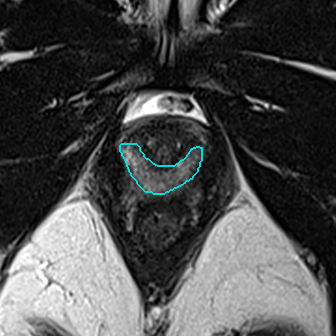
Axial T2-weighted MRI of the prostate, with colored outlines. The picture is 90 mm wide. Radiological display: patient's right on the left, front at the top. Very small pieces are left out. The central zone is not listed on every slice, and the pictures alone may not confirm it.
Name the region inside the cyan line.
The peripheral zone (PZ).